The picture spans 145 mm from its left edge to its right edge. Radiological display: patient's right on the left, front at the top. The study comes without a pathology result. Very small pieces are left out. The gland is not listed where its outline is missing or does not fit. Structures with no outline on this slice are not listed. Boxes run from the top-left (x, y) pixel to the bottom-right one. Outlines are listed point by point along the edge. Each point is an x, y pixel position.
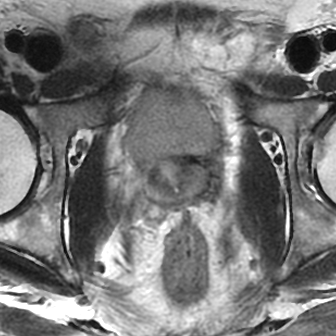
- Axial T2W image from a prostate MRI.
- This slice is at the mid-gland.
- Position of the prostate: box (125, 84) to (235, 211).
- The periprostatic adipose tissue appears in 2 pieces: outline 136,83 142,85 123,121 125,149 131,160 131,199 122,219 113,221 105,207 101,187 101,170 108,141 109,103 120,87; outline 208,89 223,90 233,97 251,118 254,126 253,140 247,154 249,174 246,192 243,199 232,205 230,199 235,182 235,166 227,151 228,126 222,111 206,94. It is outlined on both sides of the prostate.
- The lesion (gland on both sides of the midline, in 2 parts on this slice): box (125, 84) to (225, 160); box (196, 156) to (229, 204). It occupies about 65% of the gland on this slice.